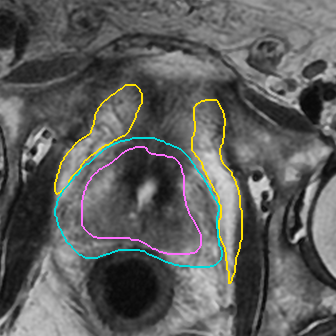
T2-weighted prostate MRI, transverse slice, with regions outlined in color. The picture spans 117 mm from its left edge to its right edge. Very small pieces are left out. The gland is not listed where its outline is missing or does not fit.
{"magenta": "central gland", "yellow": "periprostatic fat", "cyan": "prostate gland"}